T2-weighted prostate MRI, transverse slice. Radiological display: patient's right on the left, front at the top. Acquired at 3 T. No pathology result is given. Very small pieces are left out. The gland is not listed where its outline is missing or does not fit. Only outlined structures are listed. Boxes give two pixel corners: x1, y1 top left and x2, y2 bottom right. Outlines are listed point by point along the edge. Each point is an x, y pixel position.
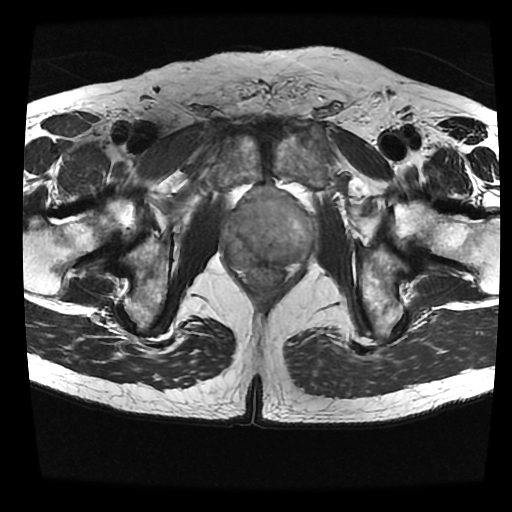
Findings: Level: mid-gland. Prostate: box x1=220 y1=182 x2=316 y2=274. Periprostatic adipose tissue, in 2 parts: outline 253,180 255,184 250,186 240,198 230,205 224,205 224,192 227,185 235,181; outline 292,178 301,179 316,192 321,203 319,216 314,216 295,196 283,188 283,181. It lies on both sides of the gland, more on the left. Fat-to-gland area ratio on this slice: about 0.2. The lesion lies in the right side of the gland: box x1=222 y1=203 x2=265 y2=269. It occupies about 35% of the gland on this slice. It is mildly hypointense to the adjacent prostate tissue.